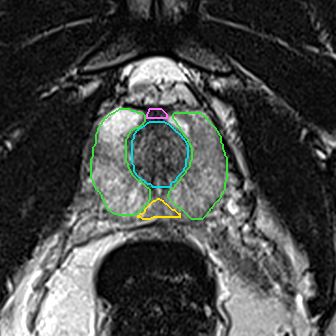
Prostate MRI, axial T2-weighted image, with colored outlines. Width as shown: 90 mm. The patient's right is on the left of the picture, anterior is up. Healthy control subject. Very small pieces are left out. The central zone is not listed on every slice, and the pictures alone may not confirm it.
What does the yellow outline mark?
The central zone.
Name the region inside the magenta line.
The anterior fibromuscular stroma.
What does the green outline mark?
The peripheral zone.
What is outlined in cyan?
The transition zone.
On this slice the prostate is 37 mm wide and 30 mm front to back. About 25% of the gland's area here is transition zone. The peripheral zone has higher T2 signal than the transition zone.